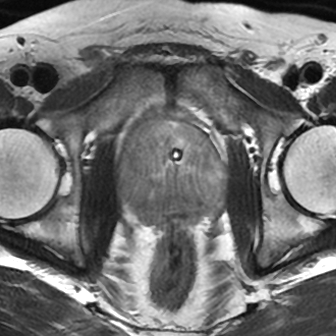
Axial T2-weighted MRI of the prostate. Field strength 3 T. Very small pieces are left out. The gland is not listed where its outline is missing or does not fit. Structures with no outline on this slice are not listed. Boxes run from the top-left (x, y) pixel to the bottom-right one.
- The prostate gland is at box (113, 113) to (231, 234).
- Position of the central gland: box (113, 113) to (231, 234).
- The lesion is in the right central gland, crossing the midline, at box (126, 120) to (207, 229). It takes up about 50% of the gland's cross-section.